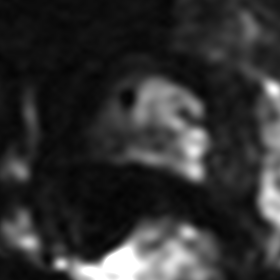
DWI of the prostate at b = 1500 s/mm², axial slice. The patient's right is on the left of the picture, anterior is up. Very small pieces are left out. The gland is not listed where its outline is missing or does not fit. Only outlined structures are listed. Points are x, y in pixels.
The lesion lies in the prostate region, left of the midline: (157, 106). Relative to the tissue around it, it is markedly hyperintense.